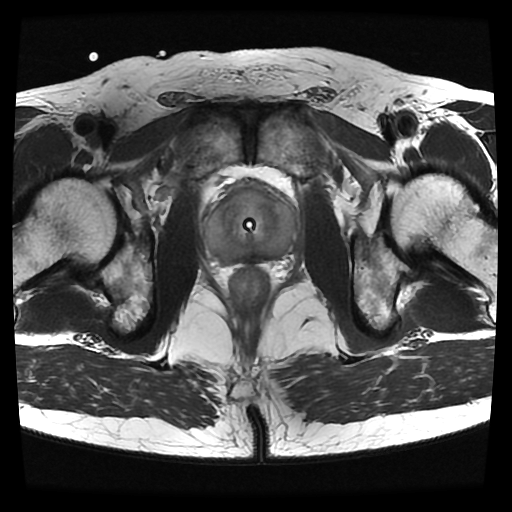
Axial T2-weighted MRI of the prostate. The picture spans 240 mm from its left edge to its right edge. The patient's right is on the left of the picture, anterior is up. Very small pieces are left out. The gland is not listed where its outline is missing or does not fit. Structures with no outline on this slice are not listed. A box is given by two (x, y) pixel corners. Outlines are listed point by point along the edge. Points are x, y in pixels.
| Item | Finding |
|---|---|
| Level | mid-gland |
| Prostate | box (202, 177)-(304, 269) |
| Central gland | box (223, 199)-(277, 250) |
| Periprostatic fat | outline (238, 159) (264, 160) (278, 166) (293, 177) (298, 195) (291, 196) (274, 185) (254, 177) (236, 178) (214, 193) (196, 220) (194, 193) (199, 176); anterior to and on both sides of the gland, more on the right; 8 mm thick in the anterior midline |
| Lesion | right peripheral zone; outline (216, 203) (220, 203) (221, 206) (220, 224) (222, 233) (227, 242) (237, 248) (236, 255) (227, 260) (216, 258) (209, 250) (206, 242) (206, 222) (211, 207); 27 x 13 mm |
| Central gland share | about 30% of the gland's area |